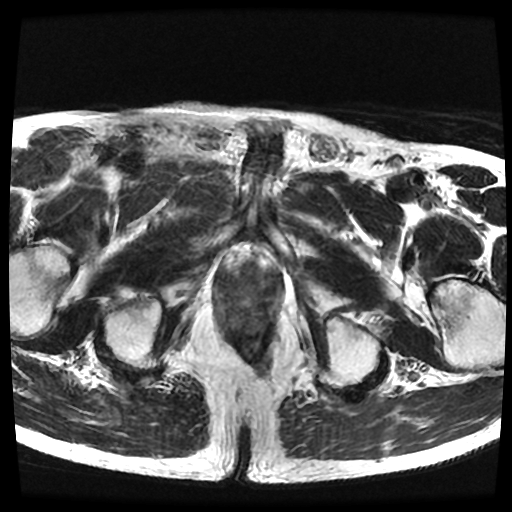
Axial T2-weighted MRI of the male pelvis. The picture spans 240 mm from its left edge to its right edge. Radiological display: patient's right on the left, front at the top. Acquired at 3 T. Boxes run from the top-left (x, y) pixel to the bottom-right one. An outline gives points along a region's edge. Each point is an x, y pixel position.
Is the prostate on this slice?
No. The slice lies below the apex of the gland.